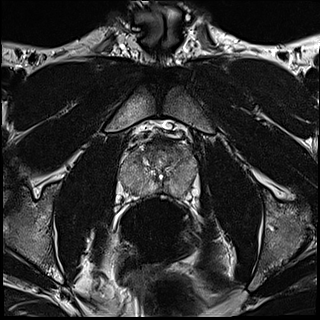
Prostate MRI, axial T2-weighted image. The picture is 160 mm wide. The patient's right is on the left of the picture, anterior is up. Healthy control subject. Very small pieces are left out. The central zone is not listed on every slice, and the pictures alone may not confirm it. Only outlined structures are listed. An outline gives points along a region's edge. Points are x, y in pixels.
Peripheral zone (PZ): right part outline (141, 145) (146, 146) (144, 166) (151, 172) (157, 187) (148, 194) (135, 195) (121, 182) (121, 171) (128, 156); left part outline (175, 145) (186, 147) (196, 160) (196, 177) (178, 198) (169, 186) (169, 176) (178, 169) (180, 163) (180, 153). Transition zone (TZ): outline (149, 145) (175, 149) (180, 154) (176, 170) (166, 177) (152, 174) (144, 165). Position of the anterior fibromuscular stroma: outline (155, 139) (169, 140) (175, 146) (166, 147) (154, 144) (147, 144).